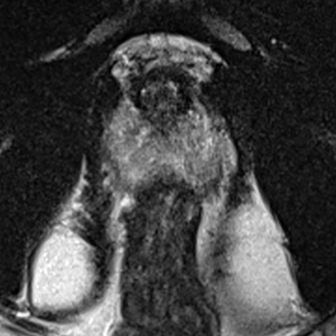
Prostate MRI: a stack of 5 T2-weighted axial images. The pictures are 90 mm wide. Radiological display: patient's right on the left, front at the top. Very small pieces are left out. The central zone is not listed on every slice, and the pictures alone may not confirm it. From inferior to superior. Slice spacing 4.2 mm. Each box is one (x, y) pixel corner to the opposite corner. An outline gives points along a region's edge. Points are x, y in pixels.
Picture 1. Peripheral zone: box (106, 100) to (225, 192).
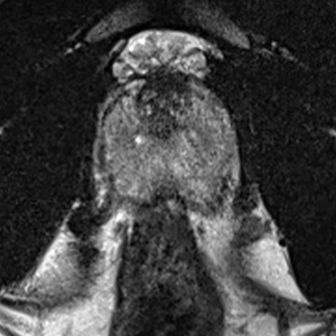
Picture 2. Peripheral zone: box (107, 83) to (234, 202).
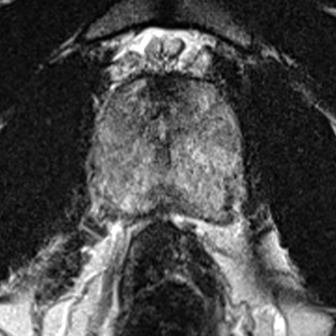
Picture 3. The peripheral zone lies on both sides: on the right at outline 143,77 145,86 128,116 130,141 163,177 135,215 126,217 100,194 98,134 111,98; on the left at box (173, 79) to (244, 225).
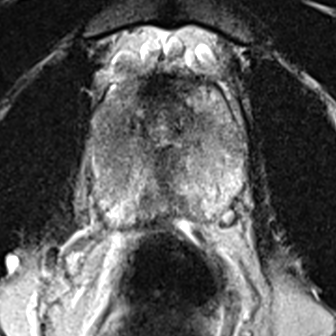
Picture 4. The peripheral zone lies on both sides: on the right at box (89, 83) to (160, 227); on the left at box (171, 83) to (244, 217).
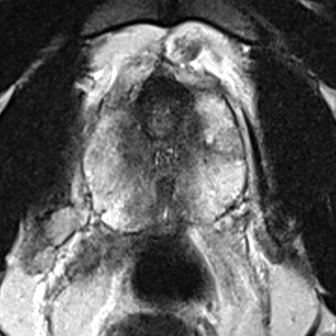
Picture 5. Central zone: box (126, 120) to (203, 176).
Summary: Largest cross-section: about 41 x 40 mm (transverse x anteroposterior). The transition zone accounts for about 15% of the outlined gland volume.